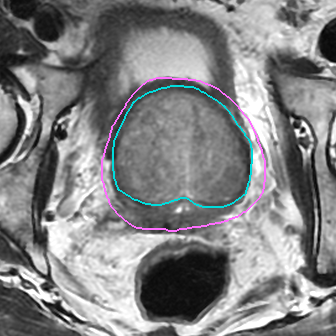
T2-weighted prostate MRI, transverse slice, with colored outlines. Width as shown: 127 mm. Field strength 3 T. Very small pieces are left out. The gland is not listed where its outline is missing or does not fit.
- The cyan line outlines the central gland.
- Outlined in magenta: the prostate.
On this slice the prostate is 61 mm wide and 57 mm front to back.